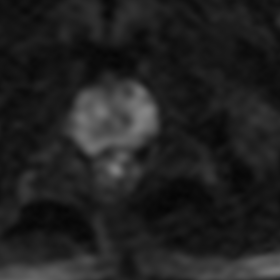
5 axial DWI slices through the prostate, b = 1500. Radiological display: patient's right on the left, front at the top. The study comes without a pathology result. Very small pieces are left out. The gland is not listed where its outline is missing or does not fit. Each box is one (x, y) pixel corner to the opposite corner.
Picture 1. Prostate gland: box (57, 69) to (166, 162). The lesion is in the left side of the gland, at box (112, 81) to (158, 147).
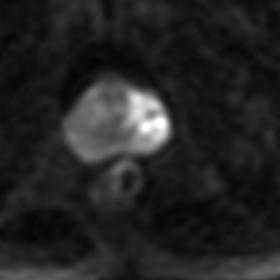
Picture 2. The prostate gland is at box (65, 57) to (189, 166). The lesion (left side of the gland): box (115, 81) to (178, 147).
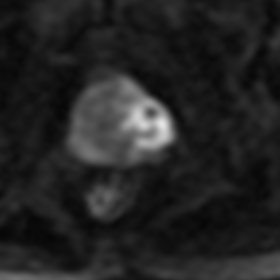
Picture 3. The prostate gland is at box (57, 65) to (185, 174). The lesion lies in the left side of the gland: box (115, 84) to (174, 154).
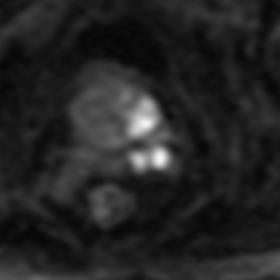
Picture 4. Position of the prostate gland: box (57, 57) to (193, 189). The lesion lies in the left side of the gland, crossing the midline: box (112, 88) to (182, 178).
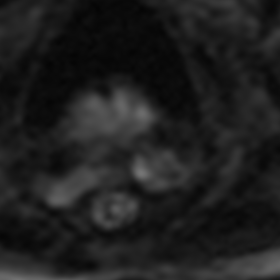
Picture 5. The lesion is in the prostate region, mostly right of the midline, at box (53, 69) to (158, 146).
The prostate has its largest area on picture 4. The lesion is in the left side of the gland, crossing the midline, on pictures 1 to 5, largest on picture 5.